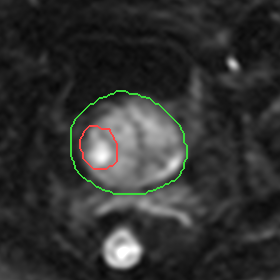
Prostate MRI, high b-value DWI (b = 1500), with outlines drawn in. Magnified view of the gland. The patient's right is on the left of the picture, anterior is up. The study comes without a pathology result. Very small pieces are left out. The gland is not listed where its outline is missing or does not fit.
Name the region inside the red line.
A lesion in the right side of the gland.
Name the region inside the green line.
The prostate gland.
The lesion is hyperintense to the adjacent prostate tissue.